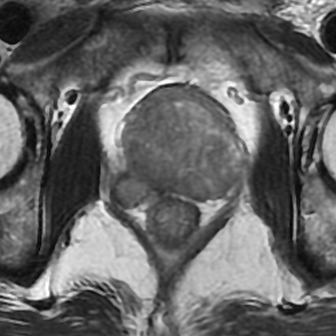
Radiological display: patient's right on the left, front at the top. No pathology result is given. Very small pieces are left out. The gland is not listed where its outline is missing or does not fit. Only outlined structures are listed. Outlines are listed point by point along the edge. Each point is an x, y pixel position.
Findings: Prostate MRI, axial T2-weighted image. The slice passes through the prostate at the mid-gland. The prostate gland is at outline 175,83 227,102 252,150 249,180 226,207 161,197 138,216 123,215 109,196 111,178 123,167 121,119 141,96. Periprostatic adipose tissue: outline 135,57 165,65 192,59 231,63 245,78 263,115 257,165 242,120 218,98 194,86 176,84 143,97 123,118 119,139 124,168 113,177 103,202 98,160 103,92 110,76. It lies anterior to and on both sides of the gland. Lesion 1 is in the right posterior gland, at outline 129,171 154,185 151,198 135,211 125,211 113,198 113,183. Lesion 2 is in the right anterior gland, at outline 163,100 172,100 177,105 181,131 169,144 157,145 143,119 143,109. Lesion 3 is in the left posterior gland, at outline 193,167 210,188 210,199 206,203 195,202 178,185 179,175.